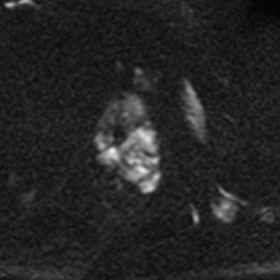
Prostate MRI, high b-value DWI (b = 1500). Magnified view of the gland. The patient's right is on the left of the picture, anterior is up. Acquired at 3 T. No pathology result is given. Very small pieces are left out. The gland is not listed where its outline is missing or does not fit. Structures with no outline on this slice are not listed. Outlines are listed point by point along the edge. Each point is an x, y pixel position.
The prostate gland is at outline 121,91 142,91 158,111 165,127 170,151 172,193 159,202 144,202 103,188 83,169 87,126 99,111 99,106 111,101. The lesion (gland on both sides of the midline): outline 142,121 151,121 156,128 156,153 161,158 163,176 163,189 159,193 144,193 135,186 111,176 92,161 90,154 92,134 98,128 112,137 118,138 128,126. It occupies about 45% of the gland on this slice. Relative to the tissue around it, it is markedly hyperintense.